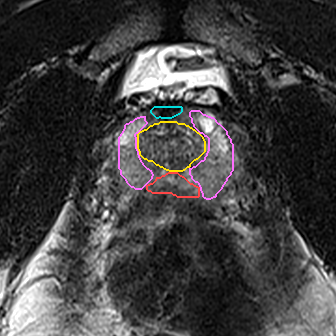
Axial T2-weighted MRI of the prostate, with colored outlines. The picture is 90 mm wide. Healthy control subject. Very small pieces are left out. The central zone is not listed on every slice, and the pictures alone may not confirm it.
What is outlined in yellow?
The transition zone.
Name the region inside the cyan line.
The anterior fibromuscular stroma (AFMS).
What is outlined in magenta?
The peripheral zone (PZ).